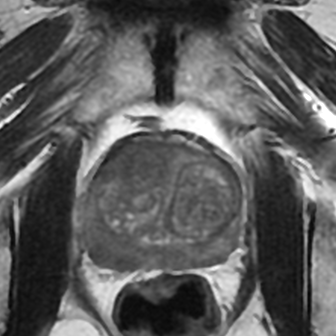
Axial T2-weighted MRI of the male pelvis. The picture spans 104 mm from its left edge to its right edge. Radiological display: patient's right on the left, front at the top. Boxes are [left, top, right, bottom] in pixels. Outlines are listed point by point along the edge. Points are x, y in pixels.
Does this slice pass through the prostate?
Yes.
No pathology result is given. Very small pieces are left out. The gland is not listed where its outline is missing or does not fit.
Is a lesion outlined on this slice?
Yes, two separate areas.
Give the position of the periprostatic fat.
Outline 179,98 189,98 205,104 233,118 253,164 253,193 247,195 244,175 241,174 238,165 229,156 207,144 188,136 170,135 166,132 153,132 155,135 161,136 149,136 146,132 131,132 115,139 99,155 79,202 79,216 73,221 70,210 73,168 82,145 90,133 107,117 127,106 152,101 162,106.
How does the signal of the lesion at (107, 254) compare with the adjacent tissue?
Mildly hypointense.
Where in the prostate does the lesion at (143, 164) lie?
In the right anterior central gland.
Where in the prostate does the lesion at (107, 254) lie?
In the right posterior peripheral zone.
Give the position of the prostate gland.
Outline 138,131 189,135 239,163 245,237 229,269 115,276 89,260 82,195 102,154.
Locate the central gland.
Outline 144,134 199,143 232,168 239,201 224,231 197,245 149,245 119,236 101,221 101,181 120,151.